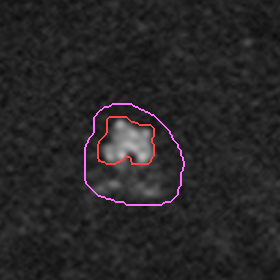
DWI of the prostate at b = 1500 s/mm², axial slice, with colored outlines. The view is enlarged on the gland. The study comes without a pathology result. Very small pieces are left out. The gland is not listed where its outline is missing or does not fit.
Outlines: Magenta: the prostate. The red line outlines a lesion in the right side of the gland, crossing the midline.
The lesion is markedly hyperintense to the adjacent prostate tissue.